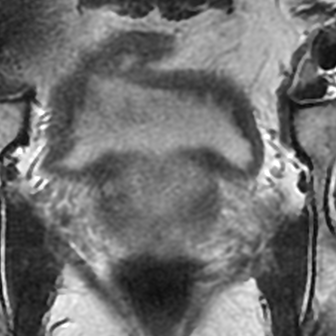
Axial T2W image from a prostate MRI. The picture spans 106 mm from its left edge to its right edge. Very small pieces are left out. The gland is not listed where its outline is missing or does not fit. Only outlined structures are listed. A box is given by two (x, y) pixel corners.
Level: base. The prostate is at box (101, 154)-(222, 244). This slice has no outlined lesion. The gland measures 38 mm transverse by 29 mm anteroposterior on this slice.